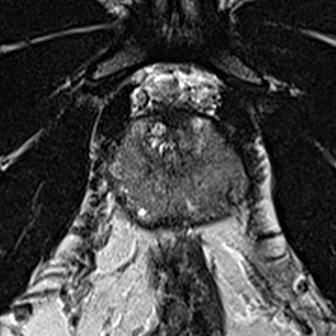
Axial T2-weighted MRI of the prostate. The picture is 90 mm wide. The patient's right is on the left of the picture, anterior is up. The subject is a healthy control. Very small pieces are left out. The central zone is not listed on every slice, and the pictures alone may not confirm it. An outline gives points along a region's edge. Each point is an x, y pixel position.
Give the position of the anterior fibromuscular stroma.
Outline 162,113 183,113 190,120 155,121 153,119 154,115.
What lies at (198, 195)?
The peripheral zone (PZ).